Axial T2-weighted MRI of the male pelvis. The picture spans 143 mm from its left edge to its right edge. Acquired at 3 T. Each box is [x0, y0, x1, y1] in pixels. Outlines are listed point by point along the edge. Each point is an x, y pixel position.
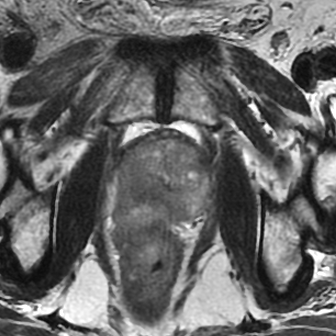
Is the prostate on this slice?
Yes.
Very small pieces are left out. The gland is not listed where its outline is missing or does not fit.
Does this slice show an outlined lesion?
Yes, one.
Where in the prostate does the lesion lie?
In the right side of the gland, crossing the midline.
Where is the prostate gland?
(167, 180).
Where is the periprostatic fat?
(136, 129).
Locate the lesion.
(147, 194).